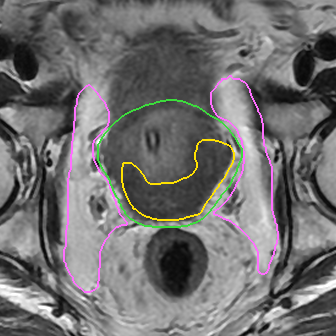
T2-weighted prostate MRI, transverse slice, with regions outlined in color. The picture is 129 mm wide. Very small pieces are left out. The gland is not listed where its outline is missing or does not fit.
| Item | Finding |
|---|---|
| Magenta | periprostatic fat |
| Green | prostate |
| Yellow | a lesion in the prostate region, across the midline |
The slice passes through the prostate at the base. Relative to the tissue around it, the lesion is hypointense. The gland measures 54 mm transverse by 48 mm anteroposterior on this slice.